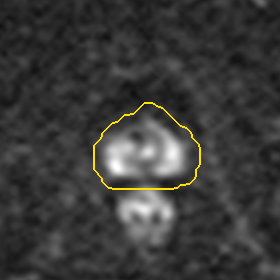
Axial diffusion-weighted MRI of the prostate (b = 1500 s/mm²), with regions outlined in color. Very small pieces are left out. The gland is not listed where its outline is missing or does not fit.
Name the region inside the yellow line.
The prostate gland.